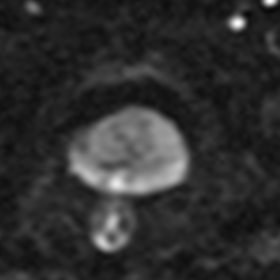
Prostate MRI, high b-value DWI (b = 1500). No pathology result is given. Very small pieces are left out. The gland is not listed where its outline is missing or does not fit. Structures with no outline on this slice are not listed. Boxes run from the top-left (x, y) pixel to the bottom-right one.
Findings: Prostate gland: box (65, 104) to (198, 202). No lesion is outlined on this slice.